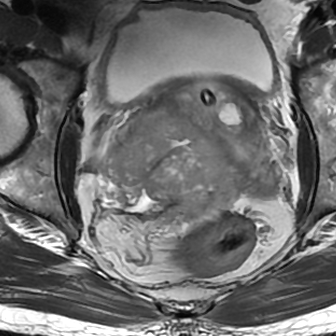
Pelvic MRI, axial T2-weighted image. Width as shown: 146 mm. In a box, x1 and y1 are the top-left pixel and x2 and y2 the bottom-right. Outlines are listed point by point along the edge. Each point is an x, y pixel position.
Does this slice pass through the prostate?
Yes.
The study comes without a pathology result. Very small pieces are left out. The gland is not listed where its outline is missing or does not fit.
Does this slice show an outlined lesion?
Yes, one.
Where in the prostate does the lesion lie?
In the right side of the gland, crossing the midline.
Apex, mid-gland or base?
Base.
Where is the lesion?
Box x1=116 y1=101 x2=276 y2=221.
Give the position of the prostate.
Box x1=109 y1=79 x2=288 y2=225.